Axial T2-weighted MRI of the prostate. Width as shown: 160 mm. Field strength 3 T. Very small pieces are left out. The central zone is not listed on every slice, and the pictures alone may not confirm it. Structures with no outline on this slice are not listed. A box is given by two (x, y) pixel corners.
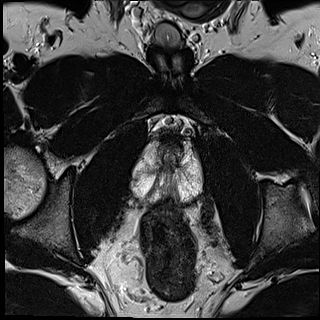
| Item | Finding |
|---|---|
| Peripheral zone | box (132, 140)-(203, 201) |
| Anterior fibromuscular stroma (AFMS) | box (160, 136)-(182, 144) |